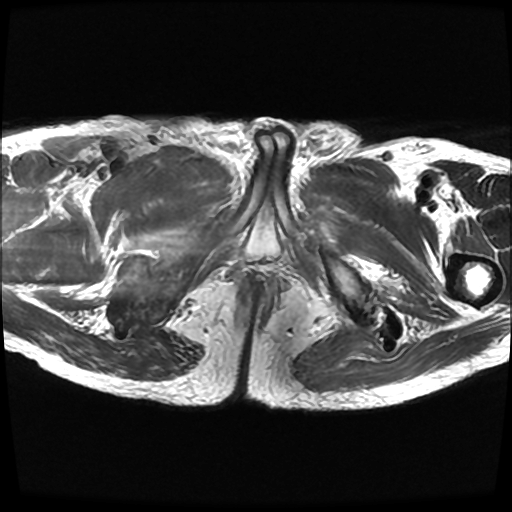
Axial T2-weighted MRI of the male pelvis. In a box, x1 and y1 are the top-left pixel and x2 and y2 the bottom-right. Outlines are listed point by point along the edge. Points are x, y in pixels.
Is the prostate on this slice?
This slice does not pass through the prostate. The slice lies below the apex of the gland.